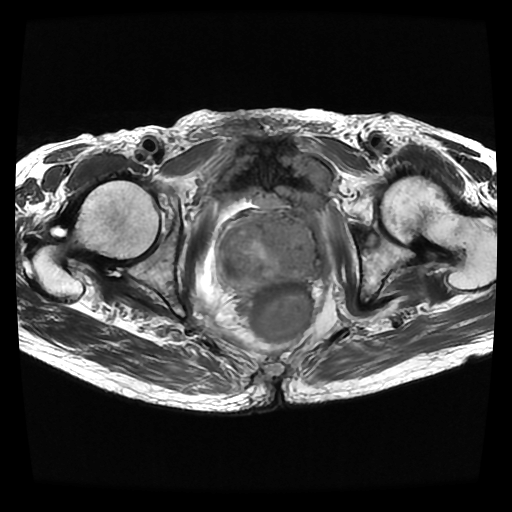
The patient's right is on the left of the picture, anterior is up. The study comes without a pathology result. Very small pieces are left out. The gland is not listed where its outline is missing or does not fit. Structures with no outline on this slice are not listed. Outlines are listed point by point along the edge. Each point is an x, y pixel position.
Prostate MRI, axial T2-weighted image. The prostate gland is at outline (267, 209) (292, 211) (313, 227) (321, 243) (323, 273) (311, 282) (280, 282) (242, 295) (228, 293) (210, 271) (216, 226) (237, 212). The lesion (left side of the gland): outline (276, 214) (296, 218) (306, 229) (314, 244) (313, 275) (280, 277) (264, 263) (265, 221). It occupies about 35% of the gland on this slice.